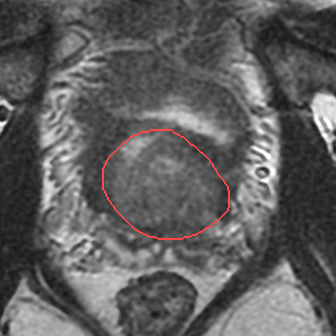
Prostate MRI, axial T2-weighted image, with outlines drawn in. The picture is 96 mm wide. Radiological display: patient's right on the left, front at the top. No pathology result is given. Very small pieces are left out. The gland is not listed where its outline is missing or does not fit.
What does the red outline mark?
The prostate.
Level: base.